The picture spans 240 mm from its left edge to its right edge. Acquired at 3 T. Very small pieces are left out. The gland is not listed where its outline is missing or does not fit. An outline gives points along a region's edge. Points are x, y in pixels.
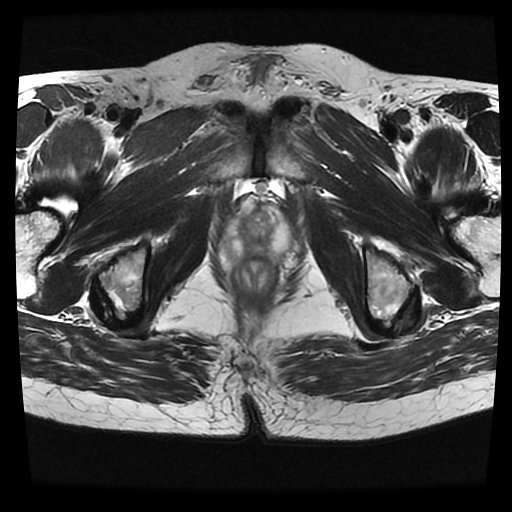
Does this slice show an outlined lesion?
Yes, one.
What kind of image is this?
Prostate MRI, axial T2-weighted image.
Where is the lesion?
Outline 243,215 247,218 246,230 249,236 254,240 264,241 263,248 245,249 240,244 236,228.
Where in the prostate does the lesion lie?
In the right peripheral zone.
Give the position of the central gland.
Outline 257,207 271,215 275,231 267,239 252,240 246,232 246,216.
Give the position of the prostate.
Outline 252,195 281,202 296,245 277,269 253,261 231,271 223,253 224,228 228,215.
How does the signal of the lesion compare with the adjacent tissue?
Mildly hypointense.